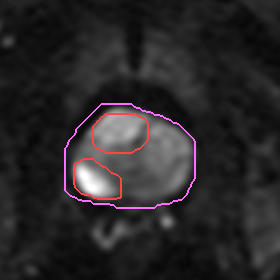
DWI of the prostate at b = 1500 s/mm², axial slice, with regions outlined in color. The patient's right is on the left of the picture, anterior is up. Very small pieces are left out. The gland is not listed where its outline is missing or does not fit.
- Outlined in magenta: the prostate.
- The red line outlines a lesion in the right anterior gland, crossing the midline and a lesion in the right posterior gland.